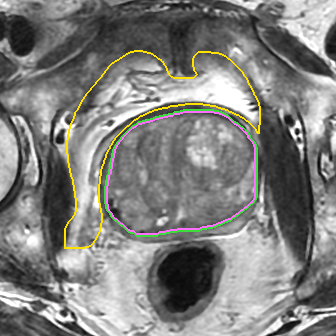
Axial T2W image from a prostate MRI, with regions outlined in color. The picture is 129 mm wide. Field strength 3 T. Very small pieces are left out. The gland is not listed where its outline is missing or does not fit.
{"magenta": "central gland", "yellow": "periprostatic adipose tissue", "green": "prostate gland"}